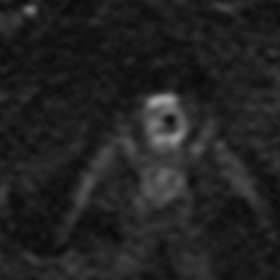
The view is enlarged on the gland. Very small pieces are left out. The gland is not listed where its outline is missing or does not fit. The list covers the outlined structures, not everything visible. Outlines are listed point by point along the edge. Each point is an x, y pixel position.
Axial diffusion-weighted MRI of the prostate (b = 1500 s/mm²). Position of the prostate gland: outline 148,62 178,67 200,92 195,143 175,162 147,160 125,128 125,88 130,77. The lesion is in the anterior gland on both sides of the midline, at outline 149,80 169,80 177,84 185,95 185,107 170,115 145,115 137,111 137,91. Relative to the tissue around it, it is markedly hyperintense.